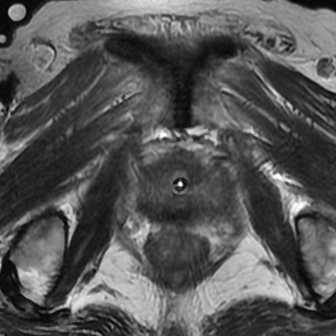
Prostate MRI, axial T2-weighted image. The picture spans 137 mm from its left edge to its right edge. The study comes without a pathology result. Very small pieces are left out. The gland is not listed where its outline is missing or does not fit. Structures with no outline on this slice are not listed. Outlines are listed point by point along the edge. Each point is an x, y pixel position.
Prostate gland: outline (182, 138) (213, 143) (240, 171) (248, 216) (239, 235) (135, 231) (120, 219) (117, 194) (131, 162) (155, 142). Periprostatic fat: outline (202, 122) (212, 122) (222, 128) (222, 146) (193, 137) (165, 137) (142, 145) (132, 144) (137, 129) (151, 123) (176, 125) (178, 129) (186, 129). It is outlined anterior to the prostate. The lesion lies in the right side of the gland, crossing the midline, in 2 parts on this slice: outline (143, 196) (151, 196) (162, 206) (188, 206) (192, 210) (192, 219) (178, 223) (148, 223) (137, 211) (138, 198); outline (178, 148) (191, 149) (203, 161) (204, 177) (199, 184) (188, 182) (182, 173) (157, 179) (146, 175) (147, 165) (155, 157). It is hypointense to the adjacent prostate tissue. The gland measures 53 mm transverse by 40 mm anteroposterior on this slice.